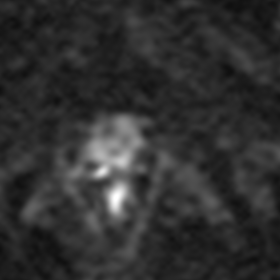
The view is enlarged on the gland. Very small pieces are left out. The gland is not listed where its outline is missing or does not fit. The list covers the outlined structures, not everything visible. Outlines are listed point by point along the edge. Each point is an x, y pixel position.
- Prostate MRI, high b-value DWI (b = 1500).
- Prostate gland: outline (109, 97) (125, 97) (150, 114) (155, 156) (141, 177) (89, 181) (71, 164) (71, 142) (87, 106).
- This slice has no outlined lesion.